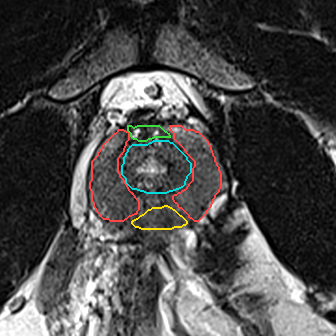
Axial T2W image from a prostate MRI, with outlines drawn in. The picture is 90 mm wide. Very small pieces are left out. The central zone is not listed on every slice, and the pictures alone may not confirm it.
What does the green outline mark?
The anterior fibromuscular stroma.
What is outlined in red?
The peripheral zone.
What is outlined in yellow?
The central zone.
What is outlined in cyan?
The transition zone.
On this slice the prostate is 35 mm wide and 28 mm front to back.